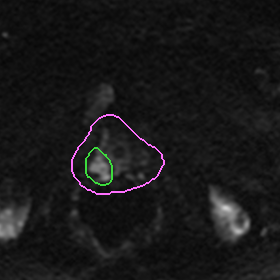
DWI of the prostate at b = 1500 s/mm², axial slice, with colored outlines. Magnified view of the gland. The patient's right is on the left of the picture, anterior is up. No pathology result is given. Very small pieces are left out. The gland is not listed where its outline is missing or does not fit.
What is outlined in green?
A lesion in the right posterior gland.
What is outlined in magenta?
The prostate gland.
Relative to the tissue around it, the lesion is markedly hyperintense.